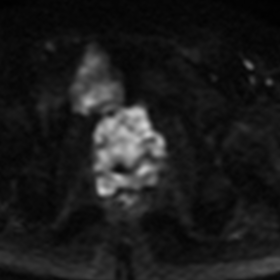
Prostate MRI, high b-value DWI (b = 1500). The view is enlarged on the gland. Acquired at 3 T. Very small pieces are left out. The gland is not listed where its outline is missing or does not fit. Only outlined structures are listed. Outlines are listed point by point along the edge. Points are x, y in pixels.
The prostate is at outline (134, 97) (150, 99) (156, 112) (170, 124) (175, 138) (172, 177) (153, 196) (125, 196) (99, 203) (92, 198) (87, 186) (89, 126) (99, 111). The lesion (gland on both sides of the midline): outline (123, 106) (143, 106) (153, 114) (167, 132) (167, 158) (147, 161) (136, 172) (107, 175) (97, 186) (91, 174) (96, 133) (106, 116). It takes up about 55% of the gland's cross-section. It is hyperintense to the adjacent prostate tissue.